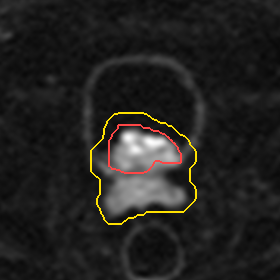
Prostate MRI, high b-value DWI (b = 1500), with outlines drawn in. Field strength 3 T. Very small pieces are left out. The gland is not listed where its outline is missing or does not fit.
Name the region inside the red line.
A lesion in the anterior gland on both sides of the midline.
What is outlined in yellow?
The prostate.
The lesion is hyperintense to the adjacent prostate tissue.